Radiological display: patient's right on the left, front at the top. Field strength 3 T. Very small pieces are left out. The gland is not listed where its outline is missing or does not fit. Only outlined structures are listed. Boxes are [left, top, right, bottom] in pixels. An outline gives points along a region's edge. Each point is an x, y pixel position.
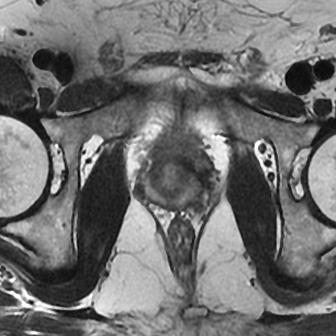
Axial T2-weighted MRI of the prostate. The slice passes through the prostate at the mid-gland. The prostate gland is at box [133, 126, 222, 211]. Periprostatic fat: outline 157,100 169,100 184,110 210,107 222,116 232,141 231,169 226,181 207,141 200,134 183,126 166,126 151,139 127,184 126,152 130,137 147,107. It is outlined anterior to and on both sides of the prostate. The lesion is in the gland on both sides of the midline, at box [147, 132, 219, 194]. It occupies about 45% of the gland on this slice. It is mildly hypointense to the adjacent prostate tissue.